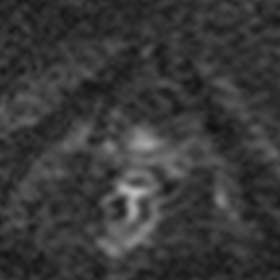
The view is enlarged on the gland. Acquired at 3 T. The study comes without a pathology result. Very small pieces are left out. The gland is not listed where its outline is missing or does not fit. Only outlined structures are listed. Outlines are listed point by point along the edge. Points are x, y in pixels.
{"study": "Axial diffusion-weighted MRI of the prostate (b = 1500 s/mm²)", "prostate": "outline 124,95 181,109 185,145 168,170 134,171 114,157 109,131", "lesion": "none outlined"}